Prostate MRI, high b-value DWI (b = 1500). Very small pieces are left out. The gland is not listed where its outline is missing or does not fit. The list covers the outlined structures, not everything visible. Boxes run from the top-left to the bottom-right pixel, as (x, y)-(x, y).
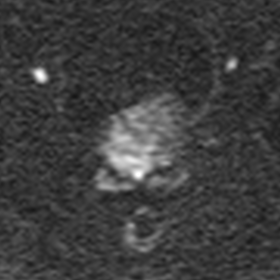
- Prostate: box (94, 87)-(200, 186).
- This slice has no outlined lesion.